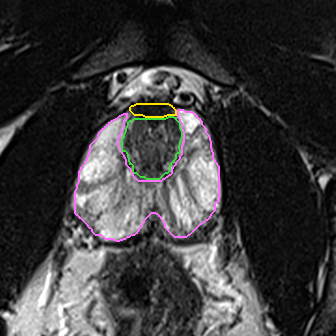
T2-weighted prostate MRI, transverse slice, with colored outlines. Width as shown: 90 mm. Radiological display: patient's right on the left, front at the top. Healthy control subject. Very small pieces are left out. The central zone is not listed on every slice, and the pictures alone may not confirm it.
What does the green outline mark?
The transition zone (TZ).
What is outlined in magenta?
The peripheral zone (PZ).
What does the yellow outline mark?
The anterior fibromuscular stroma (AFMS).
The peripheral zone has higher T2 signal than the transition zone.